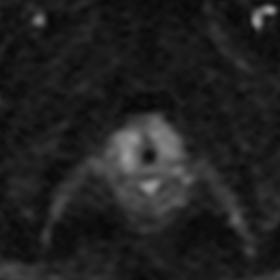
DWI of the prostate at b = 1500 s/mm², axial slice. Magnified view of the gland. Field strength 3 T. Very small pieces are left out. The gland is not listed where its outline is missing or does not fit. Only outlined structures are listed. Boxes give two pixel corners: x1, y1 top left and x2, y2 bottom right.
{"prostate": "box x1=101 y1=104 x2=186 y2=182", "lesion": "right side of the gland; box x1=111 y1=128 x2=142 y2=174; hyperintense to the adjacent tissue"}